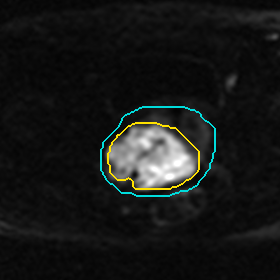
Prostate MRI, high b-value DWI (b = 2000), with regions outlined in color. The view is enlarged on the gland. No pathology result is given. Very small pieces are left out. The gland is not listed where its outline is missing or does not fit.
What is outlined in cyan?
The prostate.
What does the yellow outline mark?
A lesion in the gland on both sides of the midline.